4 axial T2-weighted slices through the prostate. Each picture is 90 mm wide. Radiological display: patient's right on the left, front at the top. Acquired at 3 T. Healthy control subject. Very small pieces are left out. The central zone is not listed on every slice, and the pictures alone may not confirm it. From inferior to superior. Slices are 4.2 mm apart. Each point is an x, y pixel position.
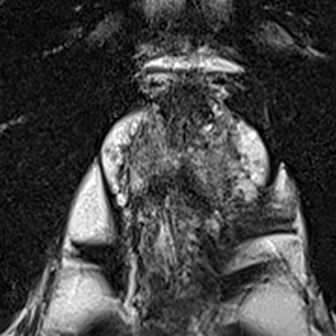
Picture 1. Position of the peripheral zone: (216, 162).
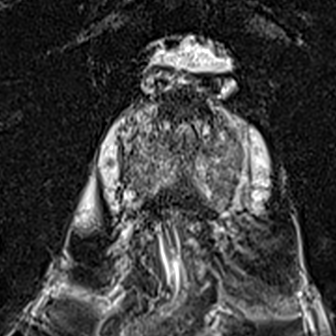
Picture 2. The peripheral zone lies on both sides: on the right at (145, 171); on the left at (218, 177).
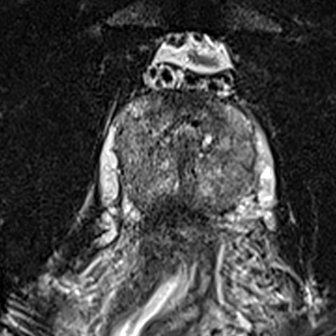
Picture 3. Peripheral zone: right part (139, 156); left part (220, 188).
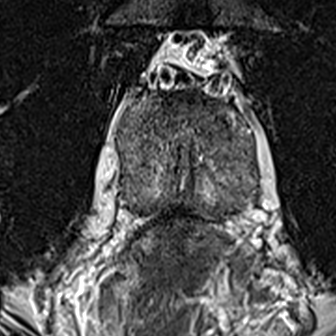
Picture 4. Peripheral zone: right part (144, 176); left part (230, 185).
Largest cross-section: about 36 x 34 mm (transverse x anteroposterior). About 20% of the outlined gland is transition zone.